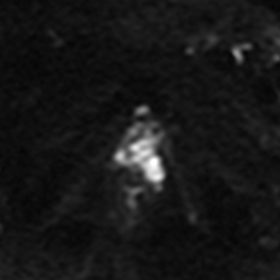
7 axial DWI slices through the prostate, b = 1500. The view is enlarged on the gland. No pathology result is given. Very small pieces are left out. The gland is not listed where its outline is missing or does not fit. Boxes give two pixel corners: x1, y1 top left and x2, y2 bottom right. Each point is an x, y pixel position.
Picture 1. Prostate gland: box x1=108 y1=109 x2=176 y2=200. The lesion is in the left side of the gland, crossing the midline, at box x1=126 y1=138 x2=165 y2=190.
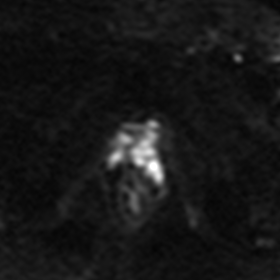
Picture 2. Position of the prostate gland: box x1=95 y1=112 x2=181 y2=200. The lesion (left side of the gland): box x1=131 y1=135 x2=170 y2=190.
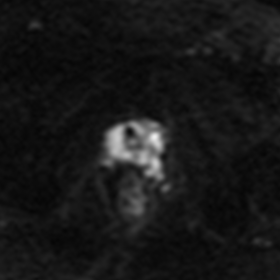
Picture 3. Prostate gland: box x1=95 y1=109 x2=181 y2=195. The lesion is in the left side of the gland, at box x1=131 y1=123 x2=170 y2=185.
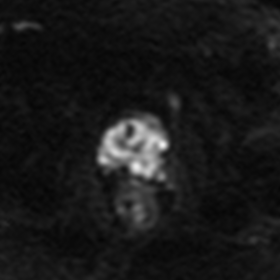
Picture 4. The prostate gland is at box x1=93 y1=109 x2=178 y2=187. The lesion (gland on both sides of the midline): box x1=106 y1=115 x2=173 y2=174.
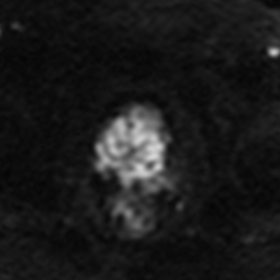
Picture 5. The lesion is in the prostate region, mostly right of the midline, at (130, 151).
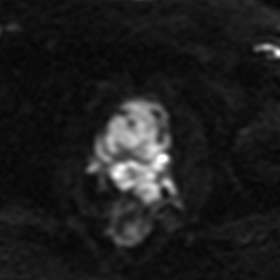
Picture 6. The prostate gland is at box x1=85 y1=86 x2=194 y2=218. The lesion (prostate region, across the midline): box x1=103 y1=148 x2=181 y2=210.
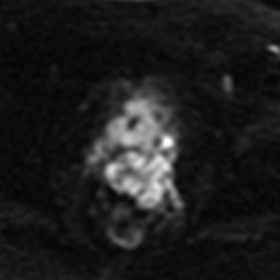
Picture 7. Prostate gland: box x1=82 y1=83 x2=199 y2=223. The lesion (gland on both sides of the midline): box x1=100 y1=120 x2=189 y2=213.
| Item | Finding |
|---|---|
| Gland | largest cross-section on picture 7 |
| Lesion | gland on both sides of the midline; pictures 1 to 7, largest on picture 7; hyperintense to the adjacent tissue on picture 7 |